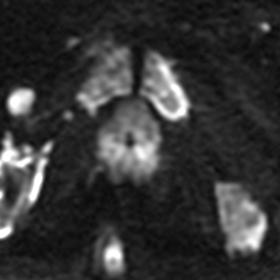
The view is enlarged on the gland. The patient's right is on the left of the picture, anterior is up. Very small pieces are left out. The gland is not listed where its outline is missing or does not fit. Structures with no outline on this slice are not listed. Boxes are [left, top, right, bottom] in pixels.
Findings: Prostate MRI, high b-value DWI (b = 1500). Prostate: box [82, 100, 172, 185]. The lesion lies in the posterior gland on both sides of the midline, in 2 parts on this slice: box [97, 135, 120, 165]; box [127, 143, 162, 173]. It is markedly hyperintense to the adjacent prostate tissue.